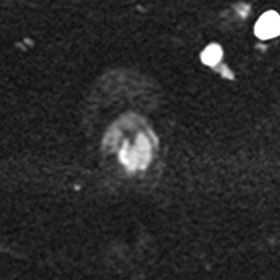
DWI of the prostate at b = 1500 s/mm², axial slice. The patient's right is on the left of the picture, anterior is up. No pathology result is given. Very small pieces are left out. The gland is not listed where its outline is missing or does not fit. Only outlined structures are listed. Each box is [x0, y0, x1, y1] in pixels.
- The prostate is at box [72, 67, 176, 194].
- The lesion is in the left posterior gland, at box [120, 130, 153, 174]. It is markedly hyperintense to the adjacent prostate tissue.